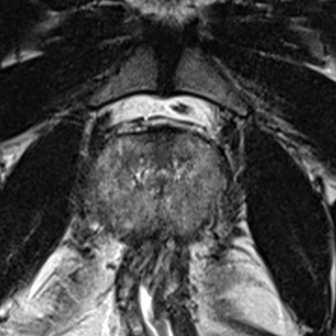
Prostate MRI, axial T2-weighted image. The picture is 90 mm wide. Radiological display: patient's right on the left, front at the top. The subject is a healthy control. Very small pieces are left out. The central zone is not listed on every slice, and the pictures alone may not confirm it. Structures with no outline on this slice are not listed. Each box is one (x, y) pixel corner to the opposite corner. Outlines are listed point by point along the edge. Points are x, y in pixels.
The peripheral zone (PZ) lies on both sides: on the right at box (92, 138) to (159, 228); on the left at outline 191,135 217,152 223,171 223,184 204,226 198,230 186,230 167,211 170,198 182,196 197,175 197,162 184,141. The transition zone is at box (131, 140) to (197, 198). The anterior fibromuscular stroma is at box (133, 131) to (185, 142). The transition zone makes up about 30% of the gland's cross-section.